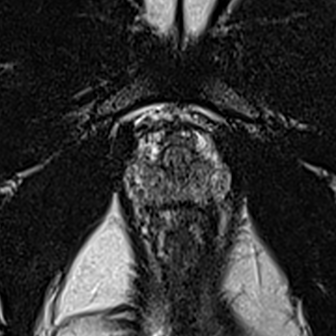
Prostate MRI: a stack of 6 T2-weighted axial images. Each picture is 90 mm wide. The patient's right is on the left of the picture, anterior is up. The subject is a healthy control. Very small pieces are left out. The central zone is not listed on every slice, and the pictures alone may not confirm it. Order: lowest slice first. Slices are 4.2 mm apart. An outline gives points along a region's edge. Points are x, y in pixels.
Picture 1. Peripheral zone: outline (150, 131) (161, 134) (157, 142) (157, 171) (168, 180) (185, 178) (204, 164) (200, 155) (199, 135) (217, 149) (226, 165) (228, 183) (214, 204) (199, 206) (195, 202) (166, 202) (139, 206) (135, 202) (127, 190) (131, 161) (138, 145).
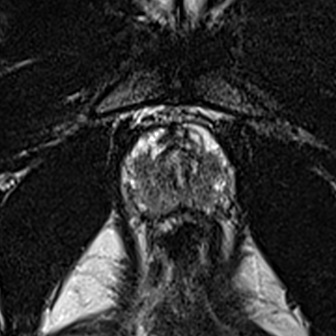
Picture 2. Position of the peripheral zone: outline (186, 126) (203, 126) (235, 165) (232, 199) (219, 211) (200, 206) (177, 206) (164, 217) (144, 217) (133, 211) (123, 191) (125, 155) (133, 144) (153, 131) (162, 146) (157, 176) (168, 193) (187, 193) (202, 178) (204, 154) (194, 134).
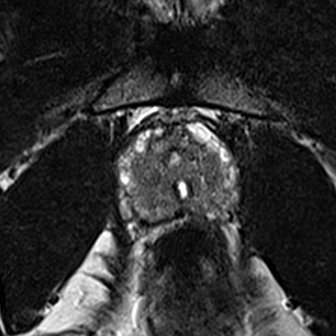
Picture 3. The peripheral zone is at outline (189, 122) (203, 124) (224, 146) (237, 171) (234, 200) (218, 219) (195, 213) (189, 208) (181, 208) (159, 223) (144, 223) (125, 199) (123, 185) (116, 174) (116, 163) (123, 151) (151, 128) (150, 149) (157, 154) (153, 187) (155, 197) (160, 202) (177, 206) (202, 202) (215, 191) (213, 176) (198, 140) (189, 133).
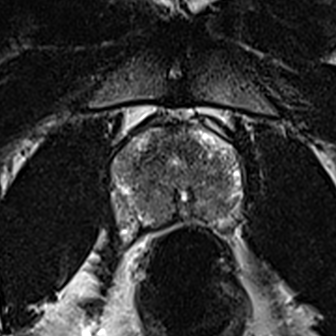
Picture 4. The peripheral zone lies on both sides: on the right at outline (157, 127) (164, 132) (144, 157) (144, 175) (155, 191) (175, 207) (157, 226) (146, 228) (135, 219) (114, 188) (114, 162) (116, 154) (135, 137); on the left at outline (192, 126) (218, 133) (239, 156) (243, 213) (229, 230) (215, 230) (191, 215) (191, 208) (213, 202) (224, 182) (224, 166) (189, 133).
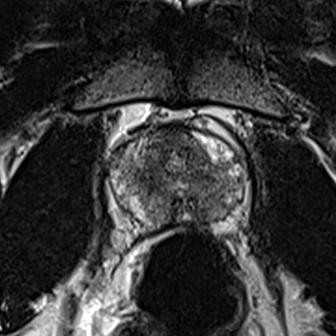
Picture 5. Position of the central zone (CZ): outline (144, 160) (155, 163) (177, 183) (197, 183) (208, 167) (217, 167) (222, 172) (222, 183) (213, 200) (178, 200) (158, 191) (144, 179).
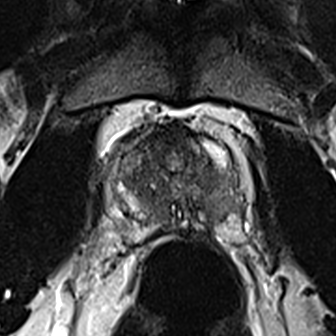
Picture 6. Position of the central zone (CZ): outline (209, 164) (215, 167) (215, 183) (189, 200) (163, 196) (150, 180) (147, 171) (155, 168) (165, 180) (192, 180) (200, 176).
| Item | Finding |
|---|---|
| Gland | 34 x 28 mm (transverse x anteroposterior) on picture 4 |
| Transition zone | about 30% of the outlined gland |